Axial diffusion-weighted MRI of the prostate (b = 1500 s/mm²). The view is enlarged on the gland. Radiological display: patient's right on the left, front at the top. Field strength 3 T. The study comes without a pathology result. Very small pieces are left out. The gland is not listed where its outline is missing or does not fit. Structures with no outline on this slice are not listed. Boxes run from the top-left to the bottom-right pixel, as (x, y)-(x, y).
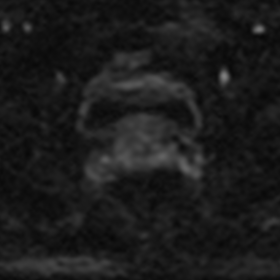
{"prostate": "box (78, 112)-(213, 188)", "lesion": "none outlined"}